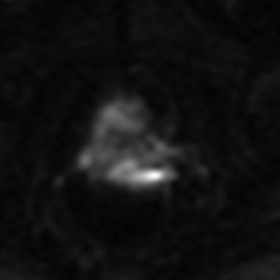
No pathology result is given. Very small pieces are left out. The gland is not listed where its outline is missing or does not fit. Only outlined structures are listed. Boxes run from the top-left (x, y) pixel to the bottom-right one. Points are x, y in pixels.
Findings: Axial diffusion-weighted MRI of the prostate (b = 2000 s/mm²). Prostate gland: box (73, 88) to (189, 197). The lesion is in the left posterior gland, at (141, 174). Relative to the tissue around it, it is markedly hyperintense.